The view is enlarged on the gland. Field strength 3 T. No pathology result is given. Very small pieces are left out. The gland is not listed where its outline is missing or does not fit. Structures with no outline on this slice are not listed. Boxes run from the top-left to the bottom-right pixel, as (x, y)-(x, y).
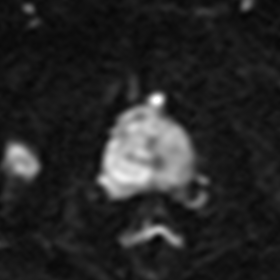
Findings: DWI of the prostate at b = 1500 s/mm², axial slice. The prostate gland is at box (88, 98)-(202, 214). The lesion (right posterior gland): box (102, 141)-(155, 198). Relative to the tissue around it, it is hyperintense.